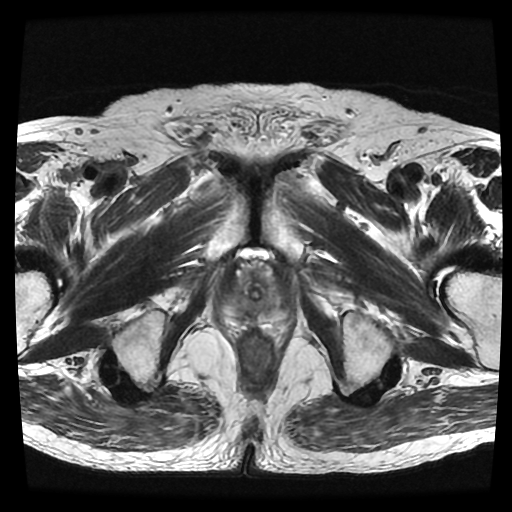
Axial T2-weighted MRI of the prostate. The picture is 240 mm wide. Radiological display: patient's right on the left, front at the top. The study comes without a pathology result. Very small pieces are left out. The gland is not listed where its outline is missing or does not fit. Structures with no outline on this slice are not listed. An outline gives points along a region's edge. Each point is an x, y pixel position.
The prostate gland is at outline 234,257 269,259 289,274 299,300 291,322 268,330 227,330 215,320 210,288. Periprostatic fat: outline 237,244 263,244 270,246 275,249 276,258 232,257 233,247. It lies anterior to the gland. Fat-to-gland area ratio on this slice: about 0.1. The lesion lies in the right posterior gland, crossing the midline: outline 244,306 258,306 265,311 262,326 238,326 234,312. Size on this slice: 14 x 10 mm. Relative to the tissue around it, it is mildly hypointense.